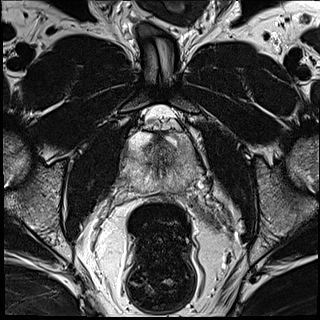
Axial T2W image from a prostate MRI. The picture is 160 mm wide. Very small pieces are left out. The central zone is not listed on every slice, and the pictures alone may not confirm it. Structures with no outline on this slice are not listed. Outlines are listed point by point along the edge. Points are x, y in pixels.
The peripheral zone (PZ) lies on both sides: on the right at outline 139,132 154,135 154,140 147,144 144,149 145,163 157,175 156,183 148,190 139,190 133,187 124,170 124,159 128,142 131,137; on the left at outline 169,134 187,136 194,145 198,158 197,176 185,192 178,192 165,180 178,160 178,153 168,138. Position of the transition zone: outline 155,139 167,140 177,151 176,164 167,175 157,175 147,166 146,149. Position of the central zone (CZ): outline 160,180 173,188 173,191 149,191. The anterior fibromuscular stroma is at outline 155,132 163,132 166,138 154,138. The transition zone makes up about 25% of the gland's cross-section. The peripheral zone has higher T2 signal than the transition zone.